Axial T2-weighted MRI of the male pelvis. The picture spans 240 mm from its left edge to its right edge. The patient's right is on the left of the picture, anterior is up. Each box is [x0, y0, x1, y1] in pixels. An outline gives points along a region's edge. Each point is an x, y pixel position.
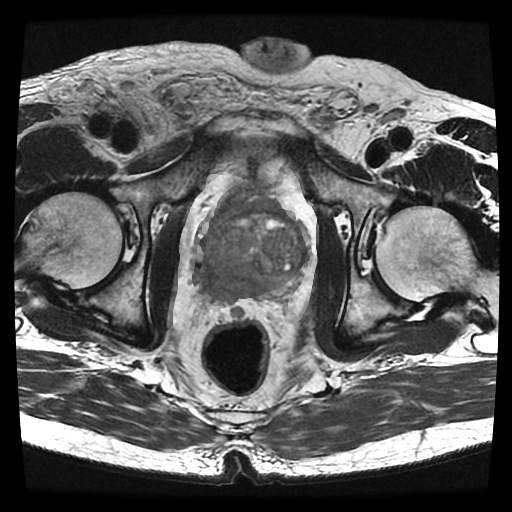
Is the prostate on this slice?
Yes.
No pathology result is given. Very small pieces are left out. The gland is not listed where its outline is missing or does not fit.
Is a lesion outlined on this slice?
Yes, one.
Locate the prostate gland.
Outline 244,203 285,210 302,231 307,261 285,287 213,308 191,283 200,265 201,236 214,214.
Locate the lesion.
Outline 207,232 234,251 247,266 260,272 262,281 254,292 233,295 219,302 203,291 199,274 204,262.
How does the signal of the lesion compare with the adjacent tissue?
Mildly hypointense.
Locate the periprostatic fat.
Outline 211,173 231,173 242,177 244,182 222,197 208,228 201,237 200,266 192,274 192,282 199,297 199,305 184,331 176,331 172,326 172,310 178,283 180,233 192,202 204,188 206,177; outline 285,167 294,171 306,199 314,207 318,217 318,265 309,306 298,323 291,319 287,302 299,286 307,267 309,259 307,244 295,216 280,206 273,188 261,179 275,175.
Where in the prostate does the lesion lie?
In the right posterior gland.